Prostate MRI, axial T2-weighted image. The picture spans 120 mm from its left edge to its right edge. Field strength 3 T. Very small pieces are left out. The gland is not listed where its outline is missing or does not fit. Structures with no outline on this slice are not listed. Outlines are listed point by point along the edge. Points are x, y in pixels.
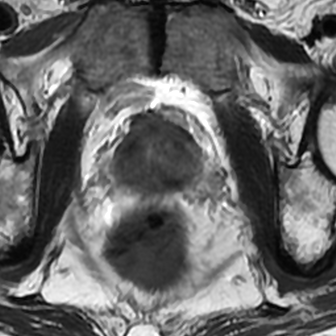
Level: mid-gland. Position of the prostate gland: outline 146,112 175,117 201,139 206,178 192,192 150,197 109,175 112,146 127,131 124,123. Position of the periprostatic adipose tissue: outline 178,76 195,83 211,100 230,146 238,196 231,198 228,185 213,168 197,136 174,118 158,113 129,120 125,124 128,132 92,178 80,184 80,152 98,99 127,81. It is outlined anterior to and on both sides of the prostate. Anterior midline fat thickness: 12 mm. The lesion is in the right side of the gland, crossing the midline, in 2 parts on this slice, at outline 134,133 142,133 142,141 153,164 145,178 124,180 117,172 117,161 128,135; outline 151,120 171,121 185,128 192,135 191,146 174,146 155,138 146,130. It occupies about 35% of the gland on this slice.